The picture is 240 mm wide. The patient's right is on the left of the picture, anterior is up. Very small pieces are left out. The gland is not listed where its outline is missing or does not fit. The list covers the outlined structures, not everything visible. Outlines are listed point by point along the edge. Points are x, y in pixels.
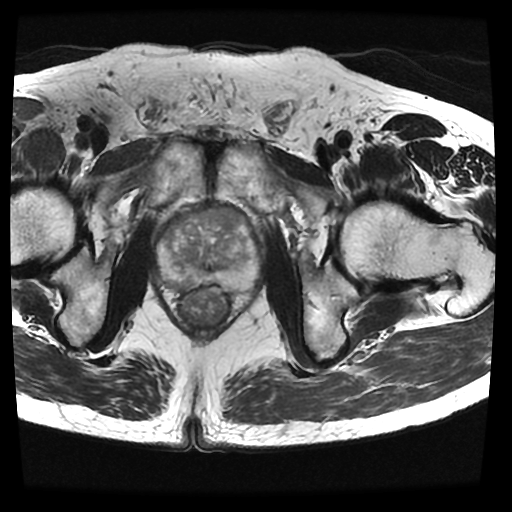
- T2-weighted prostate MRI, transverse slice.
- Position of the prostate: outline 199,192 238,192 262,210 272,238 272,271 260,288 227,296 205,287 172,295 154,281 147,240 157,213 172,200.
- The central gland is at outline 197,204 237,205 253,221 253,264 245,273 220,280 190,279 165,265 163,225.
- The lesion lies in the left anterior central gland: outline 217,208 240,212 247,224 235,231 221,229 213,223. Size on this slice: 16 x 10 mm.
- The gland measures 58 mm transverse by 48 mm anteroposterior on this slice.
- The central gland makes up about 55% of the gland's cross-section.